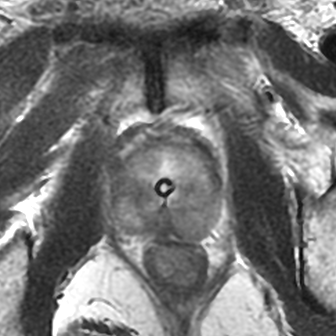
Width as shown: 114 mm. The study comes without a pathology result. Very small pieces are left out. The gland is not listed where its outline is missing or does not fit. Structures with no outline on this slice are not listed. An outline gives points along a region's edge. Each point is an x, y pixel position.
Findings: Axial T2-weighted MRI of the prostate. Level: apex. Position of the prostate gland: outline (147, 125) (182, 129) (214, 152) (223, 208) (208, 240) (133, 237) (114, 224) (114, 146). Central gland: outline (155, 142) (184, 144) (204, 155) (212, 170) (205, 207) (143, 211) (128, 200) (126, 162). Position of the periprostatic adipose tissue: outline (171, 107) (195, 107) (206, 114) (220, 129) (235, 179) (235, 228) (224, 241) (214, 242) (224, 211) (221, 166) (215, 154) (200, 139) (175, 129) (148, 127) (137, 130) (124, 139) (113, 151) (108, 182) (108, 201) (117, 233) (108, 234) (104, 230) (102, 210) (98, 203) (97, 166) (113, 127) (129, 108) (163, 111). It lies anterior to and on both sides of the gland. The lesion (left posterior peripheral zone): outline (182, 206) (204, 214) (206, 228) (202, 233) (186, 234) (174, 229) (166, 212). Size on this slice: 14 x 9 mm.